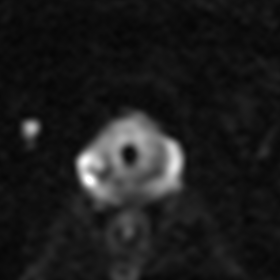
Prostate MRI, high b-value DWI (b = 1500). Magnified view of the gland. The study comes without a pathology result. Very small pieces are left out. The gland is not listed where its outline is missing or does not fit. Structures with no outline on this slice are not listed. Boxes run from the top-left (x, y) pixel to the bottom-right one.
Findings: Prostate gland: box (68, 110) to (197, 213). Lesion 1 is in the right side of the gland, at box (76, 141) to (106, 201). Relative to the tissue around it, it is hyperintense. Lesion 2 lies in the left side of the gland: box (140, 129) to (189, 201). Relative to the tissue around it, it is hyperintense.